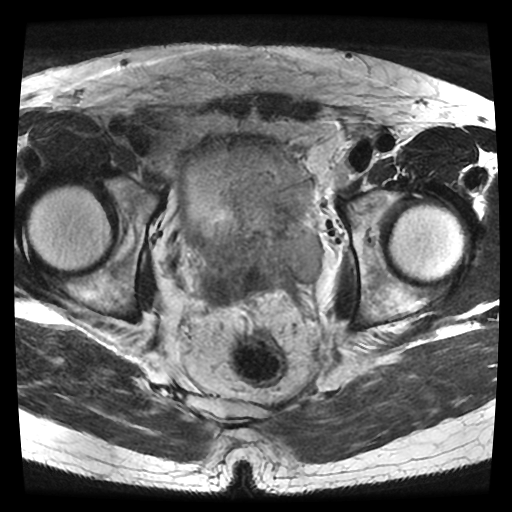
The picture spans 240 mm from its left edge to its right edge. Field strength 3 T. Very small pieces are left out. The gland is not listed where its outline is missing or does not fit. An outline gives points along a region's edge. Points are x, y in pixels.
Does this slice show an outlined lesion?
Yes, one.
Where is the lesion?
Outline 272,216 307,221 324,235 317,284 306,291 257,293 225,304 200,298 194,291 195,279 213,242 225,235 264,234.
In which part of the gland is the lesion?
In the prostate region, across the midline.
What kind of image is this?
T2-weighted prostate MRI, transverse slice.